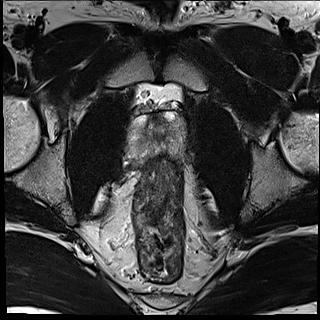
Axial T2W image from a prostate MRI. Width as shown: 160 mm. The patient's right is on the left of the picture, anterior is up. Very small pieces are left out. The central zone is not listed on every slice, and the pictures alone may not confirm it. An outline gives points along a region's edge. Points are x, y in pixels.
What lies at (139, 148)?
The peripheral zone (PZ).
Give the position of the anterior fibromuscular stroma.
Outline 150,113 162,114 163,119 150,119.
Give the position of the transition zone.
Outline 149,119 165,120 170,124 170,132 165,140 153,141 147,137 145,127.